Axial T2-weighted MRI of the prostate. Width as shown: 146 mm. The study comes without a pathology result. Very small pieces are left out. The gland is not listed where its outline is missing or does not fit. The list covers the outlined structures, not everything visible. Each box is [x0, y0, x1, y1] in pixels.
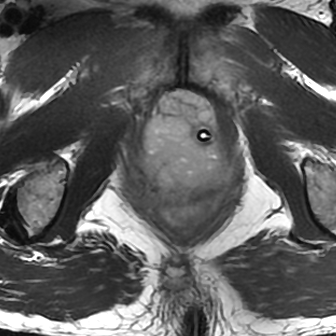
This slice is at the apex. The prostate gland is at box [134, 86, 236, 231]. The lesion (gland on both sides of the midline): box [141, 89, 231, 202]. It measures 50 x 38 mm. It takes up about 70% of the gland's cross-section.